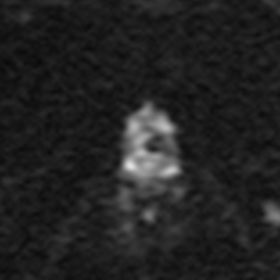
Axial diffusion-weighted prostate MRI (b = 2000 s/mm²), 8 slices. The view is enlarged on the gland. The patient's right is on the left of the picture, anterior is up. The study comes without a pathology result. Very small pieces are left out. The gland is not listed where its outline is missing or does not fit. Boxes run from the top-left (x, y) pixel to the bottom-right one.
Picture 1. Position of the prostate: box (117, 98) to (192, 191).
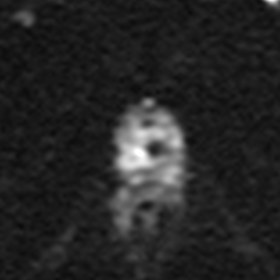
Picture 2. The prostate is at box (106, 94) to (199, 191).
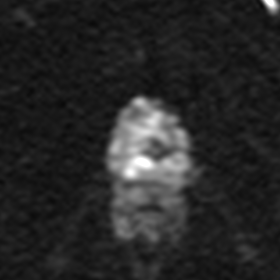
Picture 3. Prostate: box (99, 90) to (203, 198). The lesion is in the right posterior gland, at box (113, 148) to (160, 184).
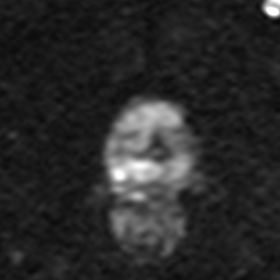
Picture 4. Position of the prostate: box (84, 80) to (217, 216). The lesion lies in the right side of the gland, crossing the midline, in 2 parts on this slice: box (99, 148) to (174, 198); box (117, 94) to (192, 137).
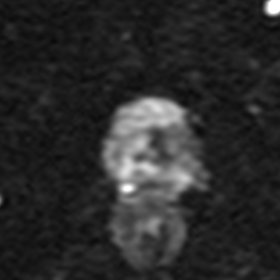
Picture 5. The prostate is at box (88, 87) to (224, 209). The lesion (right side of the gland, crossing the midline): box (95, 94) to (199, 198).
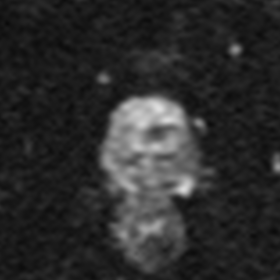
Picture 6. The prostate is at box (95, 87) to (221, 205).
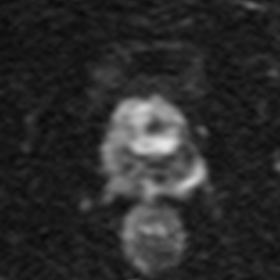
Picture 7. Position of the prostate: box (95, 87) to (213, 205).
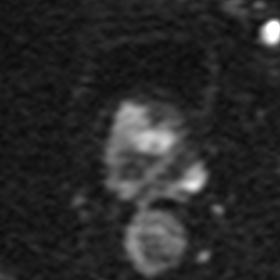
Picture 8. Prostate: box (95, 94) to (217, 213).
The prostate has its largest area on picture 4. The lesion: right side of the gland, crossing the midline, outlined on pictures 3 to 5, largest on picture 5.